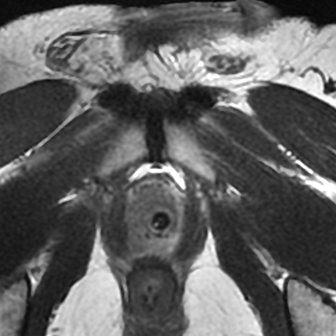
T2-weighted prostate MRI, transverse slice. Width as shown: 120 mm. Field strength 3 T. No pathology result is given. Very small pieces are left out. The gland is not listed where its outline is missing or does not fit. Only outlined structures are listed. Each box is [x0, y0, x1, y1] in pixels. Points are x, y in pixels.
- The slice passes through the prostate at the apex.
- Position of the prostate: box [113, 174, 197, 257].
- The central gland is at (162, 222).
- Position of the periprostatic fat: (176, 168). It lies anterior to the gland.
- The lesion (anterior gland on both sides of the midline): box [126, 180, 176, 224]. It measures 20 x 12 mm.